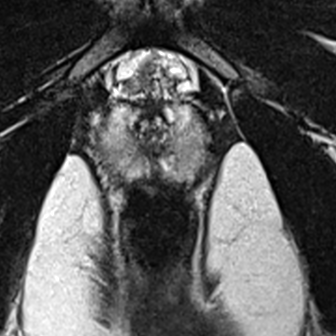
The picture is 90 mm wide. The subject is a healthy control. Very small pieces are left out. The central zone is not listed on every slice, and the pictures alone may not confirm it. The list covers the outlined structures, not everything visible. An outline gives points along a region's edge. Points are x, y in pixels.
- Axial T2-weighted MRI of the prostate.
- Peripheral zone: outline (117, 105) (137, 111) (130, 135) (147, 159) (158, 159) (167, 148) (171, 115) (166, 107) (180, 105) (195, 110) (208, 133) (208, 155) (197, 177) (191, 181) (171, 181) (159, 174) (150, 174) (145, 181) (121, 177) (106, 159) (98, 139) (98, 122).
- The transition zone is at outline (146, 119) (167, 125) (167, 147) (157, 157) (144, 157) (134, 142) (134, 124).
- Anterior fibromuscular stroma: outline (146, 108) (161, 110) (162, 113) (169, 118) (169, 123) (164, 123) (158, 116) (148, 116) (138, 121) (139, 116).
- On this slice the prostate is 29 mm wide and 21 mm front to back.
- The peripheral zone is hyperintense to the transition zone.